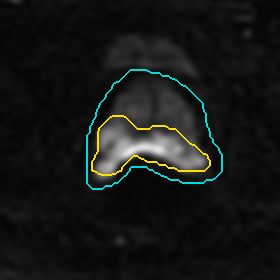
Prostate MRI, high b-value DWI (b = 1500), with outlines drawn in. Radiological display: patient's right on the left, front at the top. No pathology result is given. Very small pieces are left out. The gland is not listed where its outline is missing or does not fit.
Outlined in cyan: the prostate gland. Yellow: a lesion in the posterior gland on both sides of the midline.
The lesion is markedly hyperintense to the adjacent prostate tissue.